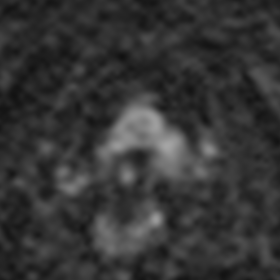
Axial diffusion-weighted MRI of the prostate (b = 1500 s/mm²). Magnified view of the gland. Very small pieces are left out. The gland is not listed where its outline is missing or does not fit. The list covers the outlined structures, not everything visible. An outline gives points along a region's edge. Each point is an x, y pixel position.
- The prostate gland is at outline (135, 89) (149, 89) (207, 130) (210, 189) (178, 189) (145, 202) (108, 202) (98, 192) (94, 138) (112, 107).
- The lesion is in the left side of the gland, crossing the midline, at outline (152, 124) (184, 124) (198, 138) (207, 174) (193, 181) (143, 180) (142, 134). It occupies about 30% of the gland on this slice. It is hyperintense to the adjacent prostate tissue.